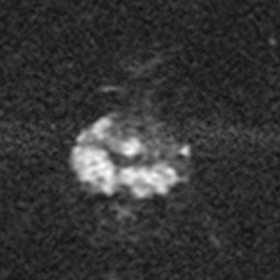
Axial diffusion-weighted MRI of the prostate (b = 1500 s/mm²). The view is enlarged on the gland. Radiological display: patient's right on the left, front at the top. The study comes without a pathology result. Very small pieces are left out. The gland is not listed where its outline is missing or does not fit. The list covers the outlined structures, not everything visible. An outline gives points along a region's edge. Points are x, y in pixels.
The prostate gland is at outline (107, 108) (149, 119) (157, 123) (171, 141) (188, 143) (194, 149) (196, 162) (196, 196) (162, 210) (143, 210) (76, 194) (63, 172) (67, 142). The lesion lies in the posterior gland on both sides of the midline: outline (77, 141) (105, 146) (112, 160) (119, 165) (173, 163) (189, 175) (189, 185) (176, 196) (162, 201) (108, 197) (92, 192) (74, 181) (69, 171) (69, 154). It occupies about 45% of the gland on this slice. Relative to the tissue around it, it is markedly hyperintense.